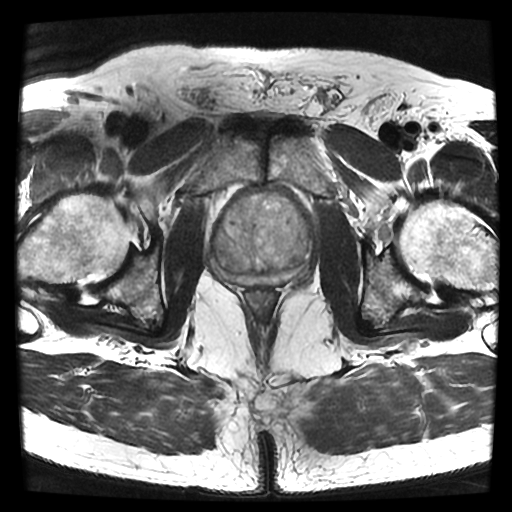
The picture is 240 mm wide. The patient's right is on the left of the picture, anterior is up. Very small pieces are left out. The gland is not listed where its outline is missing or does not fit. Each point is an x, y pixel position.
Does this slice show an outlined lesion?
No.
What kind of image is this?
Axial T2W image from a prostate MRI.
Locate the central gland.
(263, 234).
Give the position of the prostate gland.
(264, 238).
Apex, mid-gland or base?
Mid-gland.
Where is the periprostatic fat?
(220, 200).